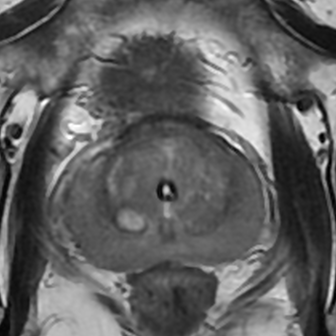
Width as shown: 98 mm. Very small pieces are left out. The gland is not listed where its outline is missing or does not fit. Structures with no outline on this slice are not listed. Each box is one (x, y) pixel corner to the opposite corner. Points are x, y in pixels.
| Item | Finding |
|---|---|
| Study | Prostate MRI, axial T2-weighted image |
| Level | mid-gland |
| Prostate gland | box (66, 120) to (261, 270) |
| Central gland | (172, 176) |
| Periprostatic adipose tissue | (74, 127); (229, 101); on both sides of the gland; 0.4 times the gland's area |
| Lesion | none outlined |
| Gland size | 57 x 44 mm (transverse x anteroposterior) |
| Central gland share | about 50% of the gland's area |